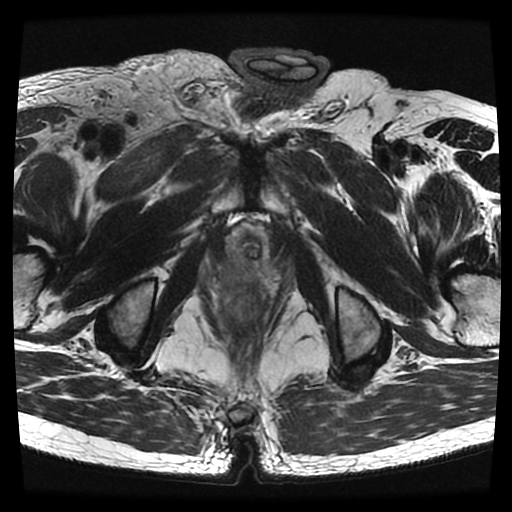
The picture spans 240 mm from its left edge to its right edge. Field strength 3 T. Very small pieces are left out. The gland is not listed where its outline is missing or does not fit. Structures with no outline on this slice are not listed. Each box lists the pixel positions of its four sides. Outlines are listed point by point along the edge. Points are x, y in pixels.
{"study": "Prostate MRI, axial T2-weighted image", "level": "apex", "prostate": "box left=219, top=219, right=267, bottom=294", "periprostatic adipose tissue": "outline (234, 211) (263, 211) (270, 216) (270, 222) (243, 219) (227, 227) (227, 217); anterior to the gland; 4 mm thick in the anterior midline", "lesion": "right posterior gland; box left=222, top=255, right=253, bottom=290; 18 x 14 mm; about 35% of the gland's cross-section"}